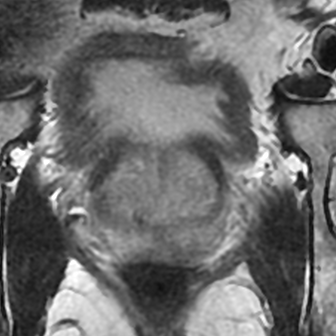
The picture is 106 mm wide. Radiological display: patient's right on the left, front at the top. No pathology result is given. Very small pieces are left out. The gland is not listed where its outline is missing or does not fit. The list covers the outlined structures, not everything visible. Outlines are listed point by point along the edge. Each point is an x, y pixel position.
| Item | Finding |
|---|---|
| Study | Prostate MRI, axial T2-weighted image |
| Level | base |
| Prostate gland | outline 127,136 204,139 224,157 233,208 211,254 131,265 90,251 72,233 66,199 75,175 97,147 |
| Central gland | outline 131,140 199,143 218,155 225,202 212,228 149,239 99,221 86,192 89,165 |
| Lesion | none outlined |
| Gland size | 52 x 40 mm (transverse x anteroposterior) |
| Central gland share | about 65% of the gland's area |